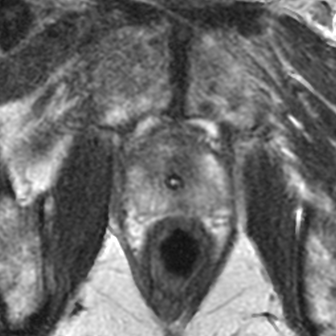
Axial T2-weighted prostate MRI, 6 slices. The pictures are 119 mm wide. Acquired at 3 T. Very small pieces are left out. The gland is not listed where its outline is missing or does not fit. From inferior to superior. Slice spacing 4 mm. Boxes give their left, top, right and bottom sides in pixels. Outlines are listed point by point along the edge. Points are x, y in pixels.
Picture 1, apex. Periprostatic fat: right part outline (150, 112) (170, 112) (176, 116) (176, 121) (155, 131) (148, 138) (147, 144) (136, 152) (119, 151) (118, 137) (136, 118); left part box left=184, top=115, right=222, bottom=143.
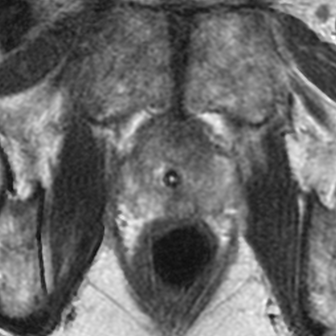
Picture 2, apex. The periprostatic fat lies on both sides: on the right at outline (143, 103) (162, 103) (164, 109) (143, 127) (128, 153) (113, 160) (99, 141) (89, 137) (90, 127); on the left at box left=197, top=111, right=245, bottom=152. Lesion 1 lies in the anterior gland on both sides of the midline: box left=154, top=111, right=212, bottom=160.
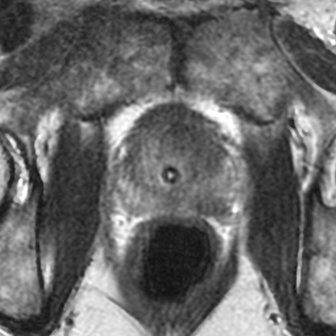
Picture 3, mid-gland. Position of the periprostatic fat: outline (149, 84) (156, 84) (166, 90) (171, 87) (192, 87) (210, 92) (220, 102) (236, 110) (242, 117) (245, 126) (245, 146) (240, 146) (208, 112) (184, 99) (165, 99) (147, 107) (130, 122) (115, 153) (109, 161) (105, 161) (103, 131) (107, 115) (126, 96). Lesion 1 (left side of the gland, crossing the midline, in 2 parts on this slice): box left=160, top=122, right=229, bottom=180; box left=195, top=192, right=233, bottom=220.
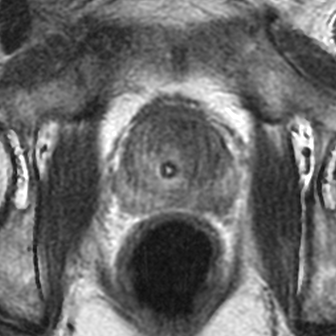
Picture 4, mid-gland. The periprostatic fat is at outline (135, 71) (161, 71) (176, 78) (199, 72) (215, 72) (227, 76) (257, 120) (256, 150) (252, 150) (246, 136) (216, 106) (181, 90) (165, 92) (145, 102) (120, 127) (114, 144) (103, 163) (98, 164) (97, 136) (100, 122) (116, 88) (127, 75). Lesion 1 (left side of the gland, in 2 parts on this slice): box left=172, top=114, right=233, bottom=184; box left=195, top=188, right=229, bottom=214.
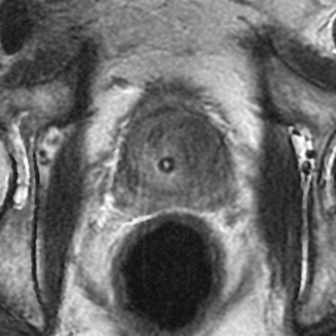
Picture 5. Position of the periprostatic fat: outline (141, 39) (179, 50) (240, 42) (258, 54) (264, 65) (268, 123) (268, 153) (258, 193) (240, 127) (200, 83) (183, 76) (159, 76) (145, 83) (124, 107) (95, 197) (84, 209) (79, 206) (75, 186) (78, 120) (91, 78) (106, 59). Lesion 1 is in the left side of the gland, at box left=180, top=116, right=230, bottom=193. Lesion 2 is in the right posterior gland, at box left=110, top=163, right=140, bottom=210.
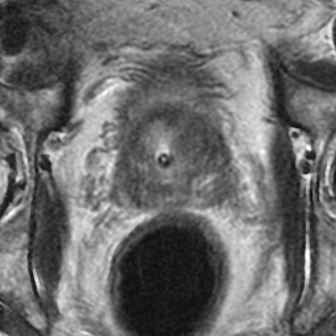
Picture 6. The periprostatic fat lies on both sides: on the right at outline (94, 49) (127, 61) (138, 81) (120, 105) (119, 127) (101, 165) (103, 208) (74, 263) (62, 205) (67, 120) (74, 67); on the left at outline (244, 43) (262, 51) (275, 80) (277, 120) (270, 144) (270, 159) (277, 213) (272, 219) (268, 219) (256, 183) (245, 139) (229, 120) (225, 93) (212, 72) (217, 54). Lesion 1 (left side of the gland, in 2 parts on this slice): box left=168, top=114, right=236, bottom=177; box left=203, top=175, right=238, bottom=205. Lesion 2 (right posterior gland): box left=118, top=168, right=159, bottom=213.
At its widest the gland measures about 51 mm transverse by 48 mm anteroposterior. Lesion 1: left side of the gland, outlined on pictures 2 to 6, about 8.2 mL; mildly hypointense to the adjacent tissue on picture 4. Lesion 2 is in the right posterior gland, on pictures 5 to 6, about 1.1 mL. The outlined periprostatic fat has a volume of about 20 mL, 0.6 times that of the gland.